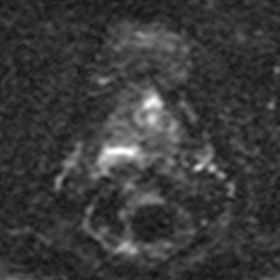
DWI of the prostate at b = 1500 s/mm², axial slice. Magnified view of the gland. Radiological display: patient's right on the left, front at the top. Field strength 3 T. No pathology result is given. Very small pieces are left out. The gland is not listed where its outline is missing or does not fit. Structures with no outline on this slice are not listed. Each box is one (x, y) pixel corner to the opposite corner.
The prostate is at box (105, 74) to (185, 166). The lesion is in the left anterior gland, crossing the midline, at box (135, 84) to (167, 114). Relative to the tissue around it, it is hyperintense.